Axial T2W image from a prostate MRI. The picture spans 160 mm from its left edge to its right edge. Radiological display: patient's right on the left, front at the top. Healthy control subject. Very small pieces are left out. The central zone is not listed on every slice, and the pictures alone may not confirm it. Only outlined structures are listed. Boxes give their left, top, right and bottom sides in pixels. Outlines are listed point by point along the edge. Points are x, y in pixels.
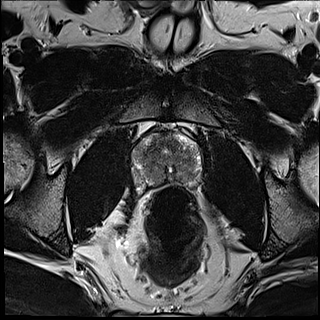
The peripheral zone (PZ) lies on both sides: on the right at outline (154, 133) (160, 135) (149, 149) (149, 158) (155, 167) (166, 175) (156, 186) (150, 187) (133, 166) (133, 151) (134, 147) (144, 138); on the left at outline (175, 132) (189, 136) (200, 148) (202, 179) (197, 183) (195, 188) (187, 188) (174, 180) (174, 176) (186, 173) (192, 162) (192, 154) (173, 136). The transition zone is at box left=149, top=138, right=192, bottom=175. The anterior fibromuscular stroma (AFMS) is at box left=159, top=132, right=174, bottom=139. The peripheral zone has higher T2 signal than the transition zone.